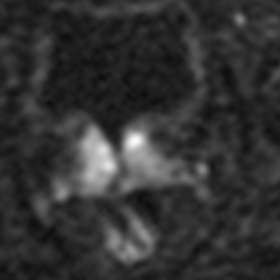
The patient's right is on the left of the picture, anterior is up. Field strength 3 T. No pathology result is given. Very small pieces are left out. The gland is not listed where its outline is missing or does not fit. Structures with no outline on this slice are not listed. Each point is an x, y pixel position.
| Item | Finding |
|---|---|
| Study | Prostate MRI, high b-value DWI (b = 1500) |
| Lesion | prostate region, across the midline; (101, 156) |